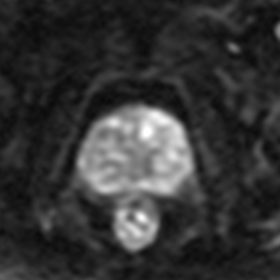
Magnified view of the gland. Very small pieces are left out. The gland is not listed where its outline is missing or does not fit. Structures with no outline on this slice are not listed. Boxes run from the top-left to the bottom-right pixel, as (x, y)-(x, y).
Axial diffusion-weighted MRI of the prostate (b = 1500 s/mm²). The prostate gland is at box (66, 92)-(203, 206). No lesion is outlined on this slice.